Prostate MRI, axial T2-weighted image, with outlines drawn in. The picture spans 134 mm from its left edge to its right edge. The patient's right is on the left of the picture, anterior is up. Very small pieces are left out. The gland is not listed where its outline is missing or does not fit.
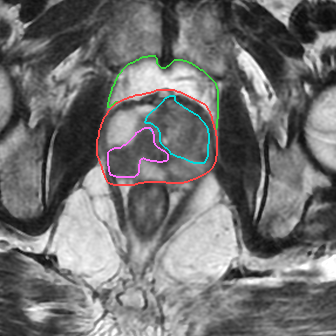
Outlines: Outlined in cyan: the central gland. Green: the periprostatic fat. The red line outlines the prostate gland. The magenta line outlines a lesion in the right posterior peripheral zone.
The lesion is hypointense to the adjacent prostate tissue. On this slice the prostate is 47 mm wide and 37 mm front to back. The central gland makes up about 30% of the gland's cross-section.